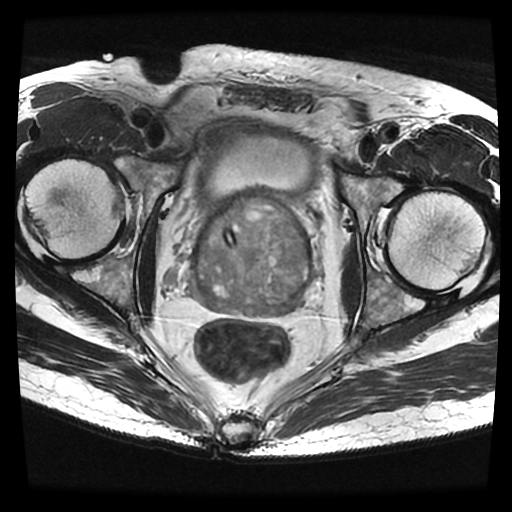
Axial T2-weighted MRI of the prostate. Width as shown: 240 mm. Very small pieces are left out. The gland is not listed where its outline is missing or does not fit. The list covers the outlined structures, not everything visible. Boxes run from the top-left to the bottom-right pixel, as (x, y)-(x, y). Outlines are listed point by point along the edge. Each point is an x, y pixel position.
Prostate gland: box (182, 192)-(321, 317). Central gland: box (197, 196)-(309, 307). The periprostatic fat appears in 2 pieces: outline (188, 185) (196, 189) (203, 217) (196, 227) (183, 268) (184, 291) (162, 311) (161, 342) (151, 308) (156, 255) (165, 216) (178, 194); outline (329, 169) (334, 176) (344, 243) (343, 294) (353, 327) (343, 342) (317, 360) (326, 331) (322, 321) (323, 242) (311, 214) (300, 200). It is outlined on both sides of the prostate. Its area is about 0.6 times that of the gland on this slice. No lesion is outlined on this slice. The gland measures 65 mm transverse by 59 mm anteroposterior on this slice.